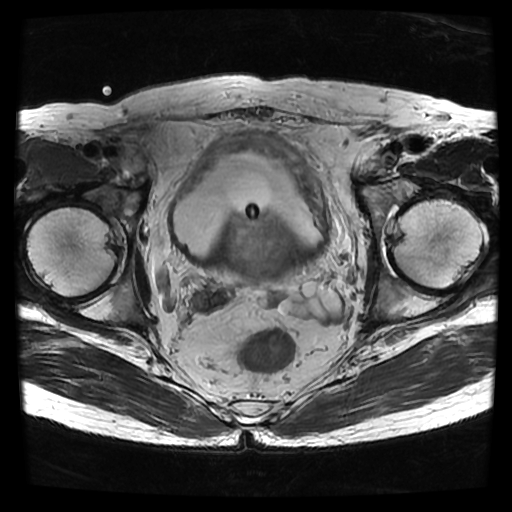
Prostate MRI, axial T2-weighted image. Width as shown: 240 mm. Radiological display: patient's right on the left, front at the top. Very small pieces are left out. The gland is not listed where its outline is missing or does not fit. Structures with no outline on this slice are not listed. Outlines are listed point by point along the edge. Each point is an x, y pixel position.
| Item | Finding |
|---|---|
| Lesion | prostate region, right of the midline; outline 210,285 216,291 221,286 231,287 232,299 227,306 215,314 199,314 191,305 191,294; 20 x 14 mm |